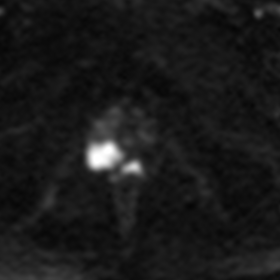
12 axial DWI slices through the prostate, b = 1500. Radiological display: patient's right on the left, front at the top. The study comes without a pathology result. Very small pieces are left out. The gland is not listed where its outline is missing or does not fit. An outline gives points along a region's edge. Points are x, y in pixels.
Picture 1. The prostate is at outline (112, 98) (138, 98) (150, 107) (160, 124) (160, 162) (147, 179) (130, 186) (80, 183) (69, 164) (69, 144) (84, 116). The lesion is in the right posterior gland, at outline (100, 134) (119, 134) (126, 144) (126, 167) (117, 176) (93, 177) (78, 164) (81, 144).
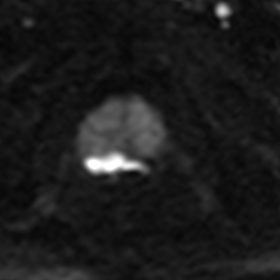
Picture 2. Prostate: outline (110, 94) (147, 95) (169, 114) (169, 160) (156, 188) (143, 195) (88, 195) (62, 158) (66, 131) (81, 107). The lesion is in the posterior gland on both sides of the midline, at outline (97, 140) (128, 140) (143, 146) (153, 156) (156, 173) (147, 182) (130, 186) (93, 185) (81, 170) (81, 153).
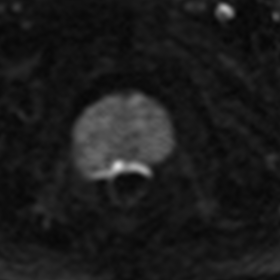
Picture 3. Prostate: outline (105, 85) (156, 89) (181, 111) (184, 154) (165, 179) (143, 189) (88, 192) (69, 176) (62, 155) (63, 122) (81, 98). The lesion is in the posterior gland on both sides of the midline, at outline (114, 152) (154, 152) (163, 160) (163, 169) (151, 177) (128, 180) (118, 186) (96, 185) (90, 179) (90, 169) (97, 167) (105, 156).
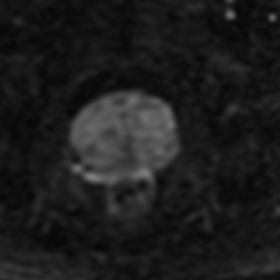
Picture 4. Position of the prostate: outline (133, 85) (150, 85) (169, 93) (181, 117) (187, 151) (154, 183) (134, 183) (104, 192) (82, 189) (66, 176) (60, 131) (96, 95).
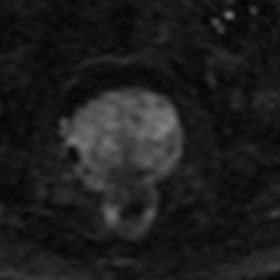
Picture 5. Position of the prostate: outline (108, 79) (157, 82) (174, 89) (187, 105) (190, 160) (176, 186) (140, 201) (100, 201) (79, 195) (69, 185) (56, 153) (57, 119) (81, 89).
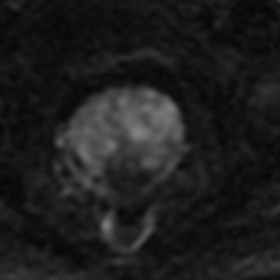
Picture 6. Prostate: outline (119, 76) (154, 79) (178, 92) (190, 117) (190, 151) (180, 171) (154, 197) (131, 207) (91, 207) (72, 198) (56, 178) (53, 127) (84, 89).
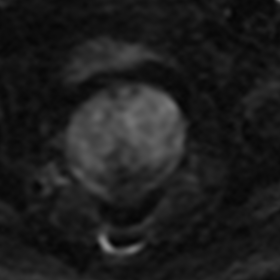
Picture 7. Position of the prostate: outline (104, 75) (163, 82) (184, 98) (190, 111) (194, 142) (181, 179) (137, 208) (88, 204) (69, 182) (58, 158) (58, 131) (72, 98).
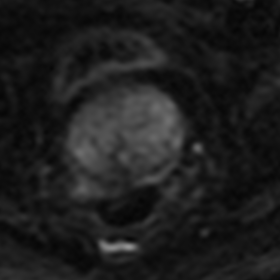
Picture 8. Prostate: outline (122, 70) (161, 73) (180, 85) (193, 111) (193, 167) (170, 189) (144, 192) (101, 207) (76, 207) (65, 191) (65, 160) (59, 143) (63, 113) (90, 83).
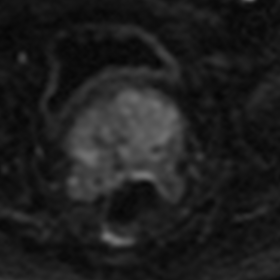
Picture 9. The prostate is at outline (113, 76) (145, 76) (172, 83) (180, 91) (190, 126) (184, 158) (187, 200) (183, 204) (167, 204) (143, 183) (125, 183) (101, 204) (61, 204) (57, 198) (57, 113) (81, 89).
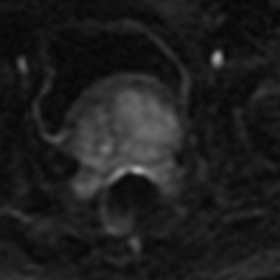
Picture 10. Prostate: outline (125, 73) (159, 79) (175, 96) (190, 132) (190, 151) (184, 161) (151, 180) (108, 180) (75, 170) (59, 146) (59, 119) (69, 101) (87, 83).
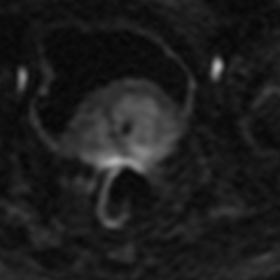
Picture 11. Prostate: outline (116, 73) (156, 77) (172, 89) (187, 114) (184, 145) (159, 167) (123, 174) (97, 171) (75, 164) (60, 143) (59, 128) (75, 95).
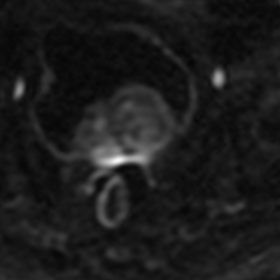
Picture 12. The prostate is at outline (117, 81) (145, 81) (171, 98) (182, 117) (182, 139) (150, 167) (132, 172) (84, 167) (71, 149) (75, 113).
The lesion is in the posterior gland on both sides of the midline, on pictures 1 to 3, largest on picture 2; markedly hyperintense to the adjacent tissue on picture 2.